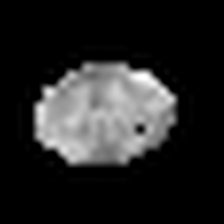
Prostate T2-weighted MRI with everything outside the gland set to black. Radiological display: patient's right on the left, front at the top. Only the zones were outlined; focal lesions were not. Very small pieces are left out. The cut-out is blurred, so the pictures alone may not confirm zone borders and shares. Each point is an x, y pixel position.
Picture 1. Peripheral zone: (157, 126).
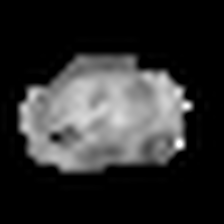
Picture 2. Peripheral zone: (163, 137).
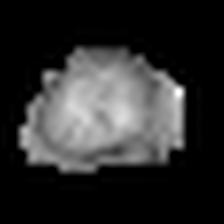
Picture 3. Peripheral zone: (165, 133).
Summary: About 60% of the outlined gland is central gland. About 40% of the outlined gland is peripheral zone.